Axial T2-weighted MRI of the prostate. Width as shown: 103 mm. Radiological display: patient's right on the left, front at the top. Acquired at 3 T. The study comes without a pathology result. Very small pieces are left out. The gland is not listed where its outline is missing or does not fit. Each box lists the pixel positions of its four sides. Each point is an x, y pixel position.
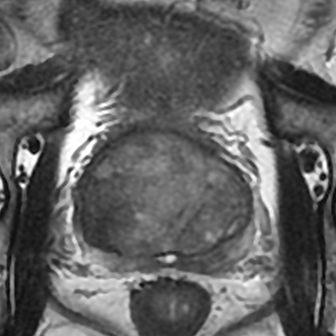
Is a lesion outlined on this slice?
Yes, one.
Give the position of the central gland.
Box left=80, top=129, right=252, bottom=255.
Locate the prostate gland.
Box left=73, top=117, right=263, bottom=280.
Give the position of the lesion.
Box left=83, top=178, right=130, bottom=242.
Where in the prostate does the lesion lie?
In the right central gland.
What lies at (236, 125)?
The periprostatic fat.
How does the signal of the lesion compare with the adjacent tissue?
Hypointense.